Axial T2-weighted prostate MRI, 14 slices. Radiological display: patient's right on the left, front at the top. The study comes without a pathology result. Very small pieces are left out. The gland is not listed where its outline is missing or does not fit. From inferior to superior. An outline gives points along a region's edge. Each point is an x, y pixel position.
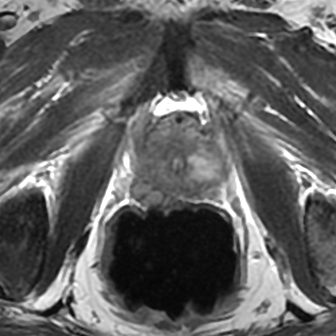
Picture 1, apex. Prostate: outline (176, 119) (198, 121) (224, 141) (237, 166) (237, 190) (195, 205) (136, 209) (134, 143) (157, 123). The lesion (gland on both sides of the midline): outline (169, 124) (191, 125) (227, 154) (232, 178) (224, 190) (139, 202) (140, 140).
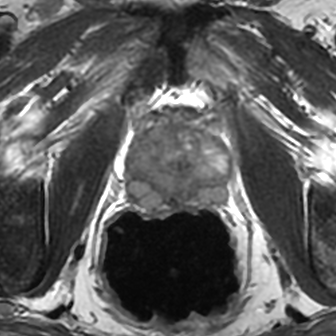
Picture 2, apex. Prostate: outline (164, 112) (200, 116) (228, 140) (239, 176) (235, 197) (171, 217) (147, 216) (129, 204) (129, 136) (140, 120). The lesion is in the gland on both sides of the midline, at outline (173, 115) (202, 123) (225, 145) (231, 191) (199, 205) (146, 210) (128, 185) (129, 151) (149, 124).
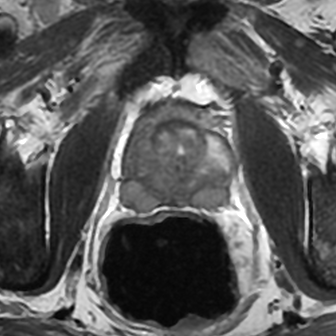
Picture 3, apex. Position of the prostate: outline (170, 101) (203, 108) (223, 128) (235, 191) (228, 213) (124, 209) (125, 155) (134, 123) (143, 108). The lesion lies in the gland on both sides of the midline: outline (156, 108) (192, 110) (215, 128) (228, 167) (227, 206) (130, 206) (134, 135).
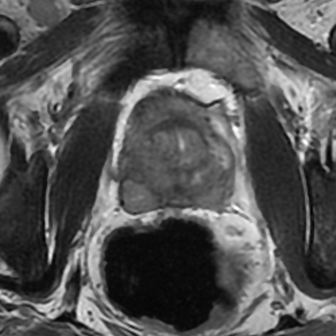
Picture 4, apex. The prostate is at outline (162, 89) (183, 101) (219, 106) (232, 120) (233, 148) (246, 182) (232, 204) (198, 214) (116, 213) (113, 157) (126, 117). The lesion (gland on both sides of the midline): outline (160, 94) (179, 106) (213, 109) (229, 119) (236, 187) (224, 203) (121, 207) (120, 157) (130, 121).
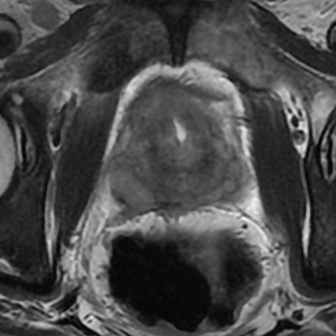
Picture 5, mid-gland. Position of the prostate: outline (157, 80) (210, 91) (228, 114) (250, 190) (207, 213) (113, 221) (116, 137) (139, 88). The lesion (gland on both sides of the midline): outline (153, 87) (192, 90) (209, 100) (238, 174) (230, 196) (186, 207) (138, 207) (120, 197) (114, 158) (134, 109).
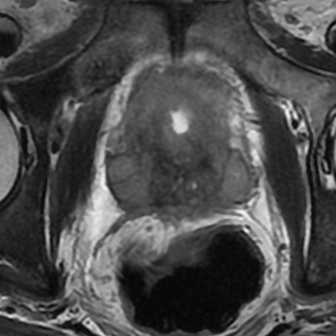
Picture 6, mid-gland. Position of the prostate: outline (153, 57) (212, 67) (236, 80) (262, 169) (253, 207) (175, 224) (124, 211) (109, 200) (97, 156). The lesion is in the posterior peripheral zone on both sides of the midline, at outline (128, 129) (141, 136) (153, 156) (177, 165) (217, 165) (233, 144) (253, 164) (254, 189) (237, 205) (194, 217) (168, 217) (120, 203) (110, 195) (104, 172).
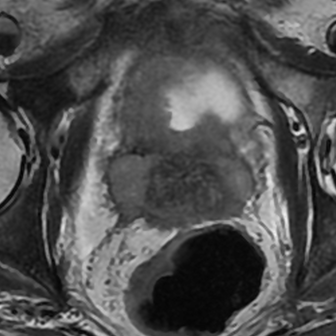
Picture 7. The lesion lies in the prostate region, across the midline: outline (122, 149) (229, 153) (244, 160) (261, 193) (233, 216) (157, 233) (127, 221) (103, 188) (108, 161).
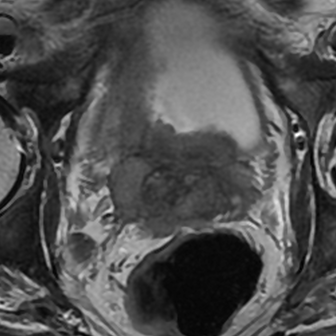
Picture 8. The lesion lies in the prostate region, across the midline: outline (156, 123) (228, 141) (256, 169) (251, 207) (177, 233) (122, 215) (103, 191) (104, 173) (135, 157) (144, 132).
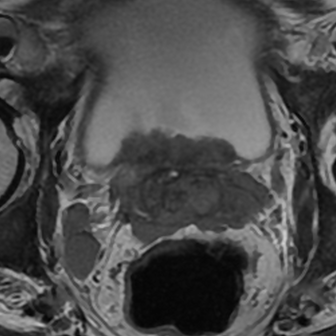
Picture 9. The lesion lies in the prostate region, across the midline: outline (138, 134) (232, 141) (274, 191) (275, 204) (232, 227) (157, 235) (132, 230) (105, 204) (104, 184) (121, 141).
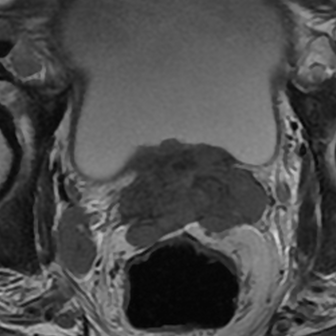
Picture 10. The lesion is in the prostate region, across the midline, at outline (175, 143) (207, 147) (260, 185) (267, 206) (252, 228) (214, 235) (195, 226) (141, 238) (123, 216) (135, 153).
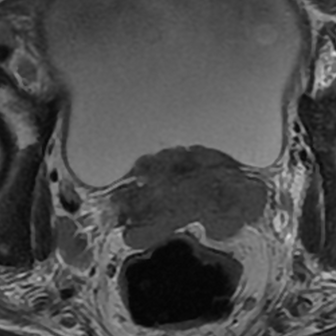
Picture 11. The lesion is in the prostate region, across the midline, at outline (209, 147) (266, 185) (271, 197) (259, 212) (220, 232) (134, 241) (111, 211) (112, 192) (148, 160).
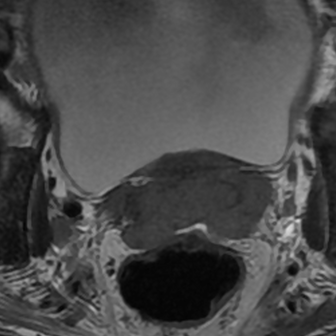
Picture 12. The lesion is in the prostate region, across the midline, at outline (203, 164) (267, 182) (252, 232) (231, 236) (210, 225) (192, 226) (145, 252) (112, 221) (125, 186).
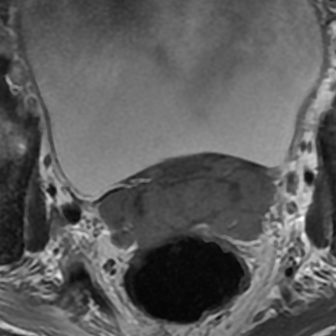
Picture 13. The lesion lies in the prostate region, across the midline: outline (187, 165) (239, 165) (262, 173) (270, 188) (266, 219) (247, 236) (181, 231) (117, 240) (106, 226) (104, 205) (147, 176).
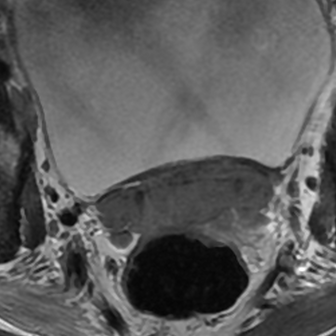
Picture 14. The lesion lies in the prostate region, across the midline: outline (224, 176) (259, 176) (274, 188) (275, 197) (259, 211) (211, 223) (130, 231) (104, 226) (105, 216) (98, 202) (104, 192) (155, 181).
Summary: The gland's cross-section is largest on picture 6. The lesion is in the prostate region, across the midline, on pictures 1 to 14, largest on picture 9.